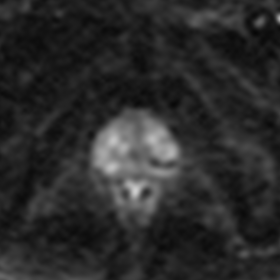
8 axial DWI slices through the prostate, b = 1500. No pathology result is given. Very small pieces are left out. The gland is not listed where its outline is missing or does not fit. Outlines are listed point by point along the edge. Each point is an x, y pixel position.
Picture 1. Position of the prostate gland: outline 122,102 153,102 183,129 183,175 172,186 112,186 93,177 85,147 99,122.
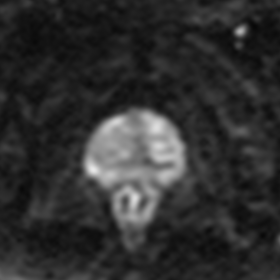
Picture 2. Position of the prostate gland: outline 125,102 159,105 183,126 193,161 182,186 165,193 97,193 82,182 79,152 86,128 99,112.
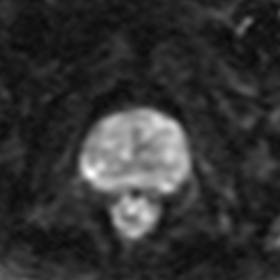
Picture 3. Prostate gland: outline 127,95 175,105 192,128 196,139 193,174 175,196 100,193 76,173 82,129 90,118.
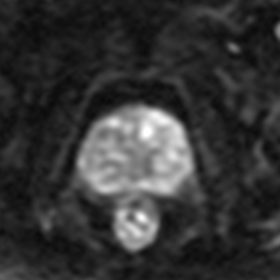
Picture 4. The prostate gland is at outline 136,92 169,102 195,131 203,165 199,195 189,203 84,206 73,196 66,176 69,142 93,112.
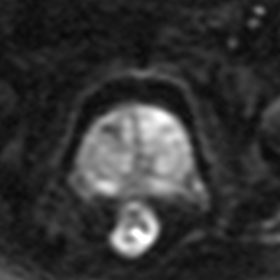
Picture 5. Position of the prostate gland: outline 123,98 160,99 183,116 205,171 195,202 79,203 69,198 73,141 96,112.
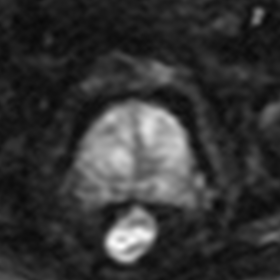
Picture 6. The prostate gland is at outline 143,91 166,99 186,116 204,181 199,202 188,210 76,202 68,188 68,152 79,129 112,99.
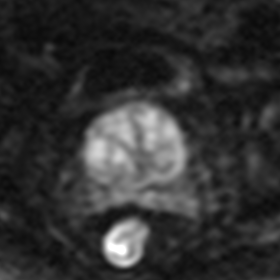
Picture 7. The prostate gland is at outline 120,94 163,98 187,119 197,165 179,187 125,191 102,187 81,172 78,129 92,109.
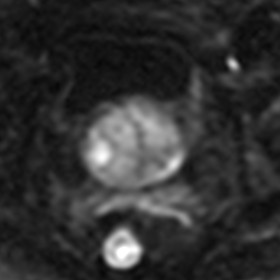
Picture 8. The prostate gland is at outline 116,91 150,99 179,125 187,159 175,180 146,194 113,194 76,169 71,157 75,119 90,105. The lesion lies in the right side of the gland: outline 89,125 110,128 118,143 118,162 107,170 93,170 82,159 79,139.
The lesion: right side of the gland, outlined on picture 8; hyperintense to the adjacent tissue.